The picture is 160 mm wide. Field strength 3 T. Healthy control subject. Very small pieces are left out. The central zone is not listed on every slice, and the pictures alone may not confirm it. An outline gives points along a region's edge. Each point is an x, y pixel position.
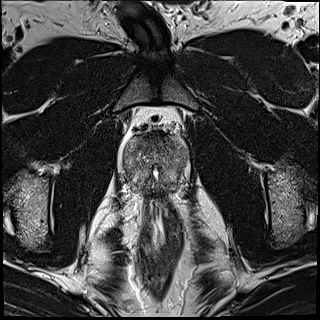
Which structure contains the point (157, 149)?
The transition zone.
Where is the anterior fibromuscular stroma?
Outline 153,130 161,130 165,133 167,133 167,135 166,136 160,136 159,135 144,136 147,132.
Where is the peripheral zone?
Outline 134,137 142,137 144,140 139,155 139,161 140,164 150,172 150,177 144,183 139,192 134,191 130,186 125,170 126,144; outline 168,134 175,134 181,138 187,150 185,175 178,189 173,189 169,184 170,181 163,175 175,153 175,147.
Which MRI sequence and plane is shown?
Axial T2W image from a prostate MRI.